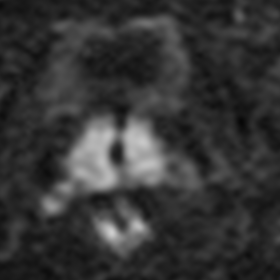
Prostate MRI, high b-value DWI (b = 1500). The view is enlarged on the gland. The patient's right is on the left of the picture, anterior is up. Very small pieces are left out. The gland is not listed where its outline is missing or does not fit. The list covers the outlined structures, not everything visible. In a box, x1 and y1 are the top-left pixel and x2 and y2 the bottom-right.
Prostate gland: box x1=55 y1=109 x2=179 y2=205. No lesion is outlined on this slice.